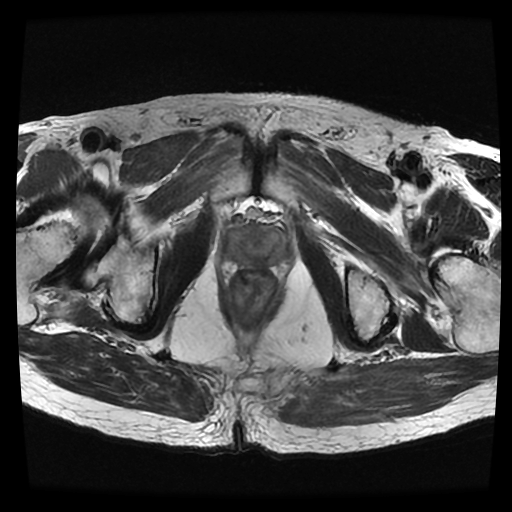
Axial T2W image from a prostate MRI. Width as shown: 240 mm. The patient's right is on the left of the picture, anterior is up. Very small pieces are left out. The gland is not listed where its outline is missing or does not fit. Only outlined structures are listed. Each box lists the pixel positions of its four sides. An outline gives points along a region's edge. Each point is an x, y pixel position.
Position of the prostate: box left=220, top=206, right=293, bottom=269. Position of the central gland: box left=225, top=218, right=284, bottom=255. Periprostatic fat: outline (252, 194) (281, 203) (282, 212) (269, 212) (256, 206) (246, 206) (242, 209) (231, 209) (232, 205) (243, 201). It is outlined anterior to the prostate. Fat-to-gland area ratio on this slice: about 0.1. The lesion is in the midline posterior peripheral zone, at box left=245, top=253, right=270, bottom=266. It measures 12 x 6 mm. Relative to the tissue around it, it is mildly hypointense. About 45% of the gland's area here is central gland.